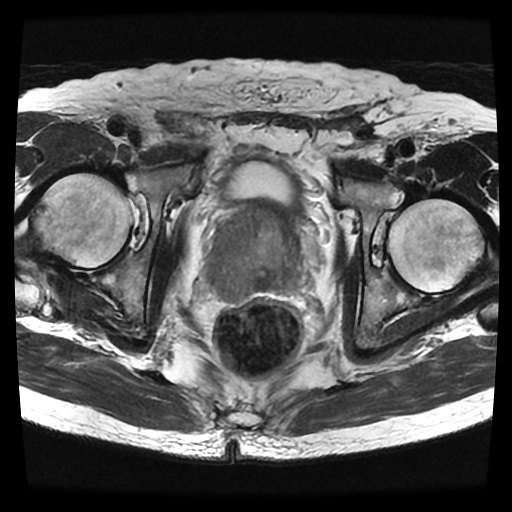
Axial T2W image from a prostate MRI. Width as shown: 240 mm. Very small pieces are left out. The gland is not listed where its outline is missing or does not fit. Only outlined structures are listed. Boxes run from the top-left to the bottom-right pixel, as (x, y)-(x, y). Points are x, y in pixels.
{"prostate": "box (201, 195)-(311, 305)", "periprostatic adipose tissue": "(182, 269); (321, 216); on both sides of the gland; 0.6 times the gland's area", "lesion": "right side of the gland; box (206, 203)-(277, 301); 49 x 32 mm; about 45% of the gland's cross-section; mildly hypointense to the adjacent tissue", "gland size": "52 x 52 mm (transverse x anteroposterior)"}